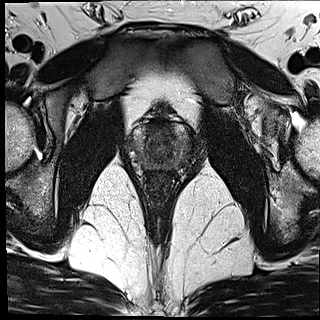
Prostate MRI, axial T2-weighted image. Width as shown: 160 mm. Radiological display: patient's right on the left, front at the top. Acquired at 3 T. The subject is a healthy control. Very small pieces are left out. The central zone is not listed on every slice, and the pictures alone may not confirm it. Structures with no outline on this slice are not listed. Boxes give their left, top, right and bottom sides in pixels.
{"peripheral zone (PZ)": "right box left=134, top=125, right=155, bottom=169; left box left=168, top=124, right=190, bottom=169", "transition zone": "box left=145, top=131, right=176, bottom=160", "anterior fibromuscular stroma": "box left=148, top=122, right=170, bottom=129", "gland size": "28 x 25 mm (transverse x anteroposterior)", "peripheral zone signal": "hyperintense to the transition zone"}